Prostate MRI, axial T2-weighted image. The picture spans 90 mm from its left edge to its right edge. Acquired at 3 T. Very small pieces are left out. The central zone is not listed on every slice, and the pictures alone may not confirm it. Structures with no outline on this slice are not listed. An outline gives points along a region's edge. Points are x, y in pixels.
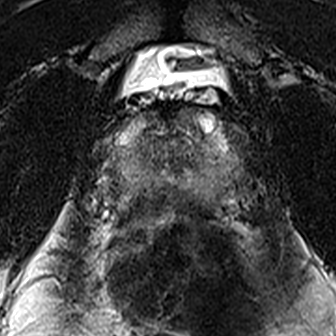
- Peripheral zone: right part outline 140,116 146,116 148,124 136,135 137,148 142,161 154,176 142,190 135,190 118,169 118,137 126,123; left part outline 191,110 214,117 234,144 234,171 211,201 202,197 189,175 189,168 203,160 208,150 208,139 193,127.
- The transition zone is at outline 160,121 185,123 206,141 206,152 183,172 166,171 139,155 136,134.
- Anterior fibromuscular stroma: outline 154,106 182,106 183,112 172,119 156,119 150,113.
- About 35% of the gland's area here is transition zone.
- The peripheral zone has higher T2 signal than the transition zone.